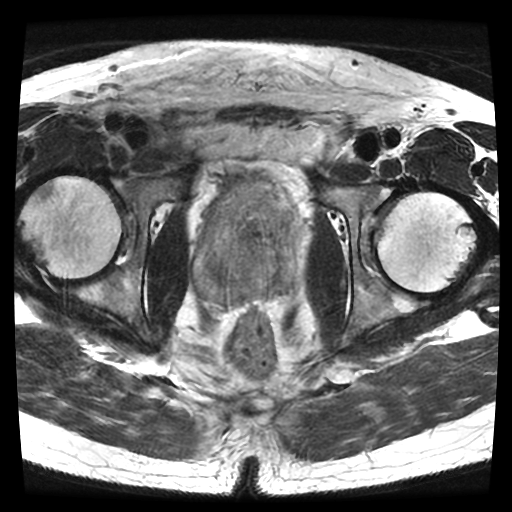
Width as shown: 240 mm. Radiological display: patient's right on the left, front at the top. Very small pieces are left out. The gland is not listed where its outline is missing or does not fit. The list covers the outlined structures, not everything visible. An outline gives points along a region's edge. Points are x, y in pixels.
Axial T2-weighted MRI of the prostate. This slice is at the mid-gland. Prostate gland: outline 242,179 276,182 296,198 301,213 298,269 287,296 246,312 222,312 201,302 195,263 211,205. The periprostatic fat is at outline 224,157 280,159 304,168 313,178 315,189 314,224 316,233 303,271 303,290 307,302 307,309 304,313 300,312 294,302 294,286 301,238 299,205 292,194 284,187 262,175 256,174 227,179 208,205 198,229 194,255 192,288 196,304 190,310 186,309 185,285 189,258 191,213 197,197 196,175 206,163. It lies anterior to and on both sides of the gland. Fat-to-gland area ratio on this slice: about 0.5. The lesion is in the left side of the gland, at outline 280,208 296,213 297,237 291,282 284,293 275,294 268,292 267,277 274,266 273,227. Size on this slice: 41 x 12 mm. On this slice the prostate is 50 mm wide and 62 mm front to back.